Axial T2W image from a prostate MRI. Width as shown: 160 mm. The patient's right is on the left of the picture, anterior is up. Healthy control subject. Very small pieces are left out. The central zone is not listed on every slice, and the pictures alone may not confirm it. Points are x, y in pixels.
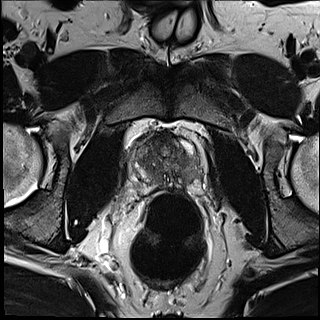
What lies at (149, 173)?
The peripheral zone.
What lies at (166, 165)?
The central zone.
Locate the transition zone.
(164, 148).